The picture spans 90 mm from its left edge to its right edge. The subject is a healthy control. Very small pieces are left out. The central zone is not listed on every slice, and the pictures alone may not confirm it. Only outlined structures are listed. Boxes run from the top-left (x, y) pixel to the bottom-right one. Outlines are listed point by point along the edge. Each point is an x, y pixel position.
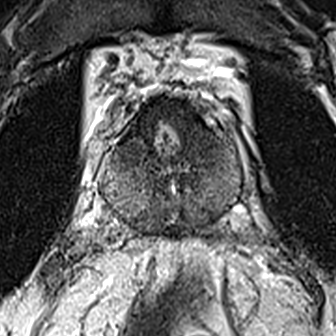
{"study": "T2-weighted prostate MRI, transverse slice", "peripheral zone": "right outline 129,138 135,140 131,166 137,177 155,190 150,207 140,212 133,223 126,223 103,193 105,170 118,147; left box (195, 137) to (243, 218)", "transition zone (TZ)": "box (133, 121) to (213, 190)", "central zone (CZ)": "box (135, 199) to (209, 235)", "anterior fibromuscular stroma": "box (137, 100) to (202, 130)", "gland size": "37 x 36 mm (transverse x anteroposterior)", "transition zone share": "about 35% of the gland's area", "peripheral zone signal": "hyperintense to the transition zone"}